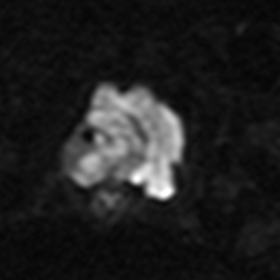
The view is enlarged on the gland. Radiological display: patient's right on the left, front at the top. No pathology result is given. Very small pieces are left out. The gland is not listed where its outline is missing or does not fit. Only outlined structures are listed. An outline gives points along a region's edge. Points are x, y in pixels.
DWI of the prostate at b = 1500 s/mm², axial slice. Position of the prostate: outline 111,70 167,84 189,106 192,157 183,194 171,206 157,207 128,192 80,201 61,183 57,164 61,137 90,79. The lesion is in the gland on both sides of the midline, at outline 106,81 146,81 171,96 183,112 186,147 170,195 149,195 124,186 104,186 94,192 69,188 69,138 84,122 87,97 97,84. It occupies about 75% of the gland on this slice.